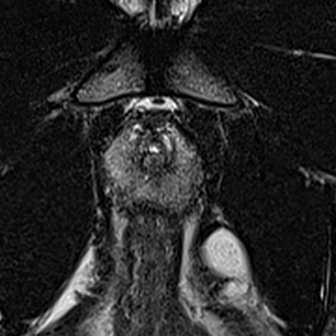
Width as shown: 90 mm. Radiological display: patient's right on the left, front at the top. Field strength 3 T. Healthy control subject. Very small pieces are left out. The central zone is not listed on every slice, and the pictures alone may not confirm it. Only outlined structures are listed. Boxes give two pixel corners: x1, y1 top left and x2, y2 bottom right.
- Axial T2W image from a prostate MRI.
- Peripheral zone (PZ): box x1=108 y1=130 x2=202 y2=210.
- Transition zone: box x1=138 y1=136 x2=174 y2=177.
- Position of the anterior fibromuscular stroma (AFMS): box x1=148 y1=126 x2=173 y2=136.
- The peripheral zone has higher T2 signal than the transition zone.